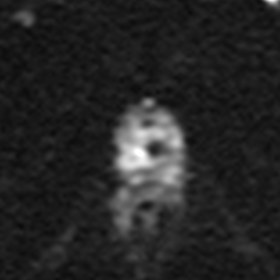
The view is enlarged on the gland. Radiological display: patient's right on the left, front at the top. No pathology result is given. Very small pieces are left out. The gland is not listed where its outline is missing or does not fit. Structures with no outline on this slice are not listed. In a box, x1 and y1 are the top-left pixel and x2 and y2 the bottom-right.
DWI of the prostate at b = 2000 s/mm², axial slice. The prostate is at box x1=106 y1=94 x2=199 y2=191. This slice has no outlined lesion.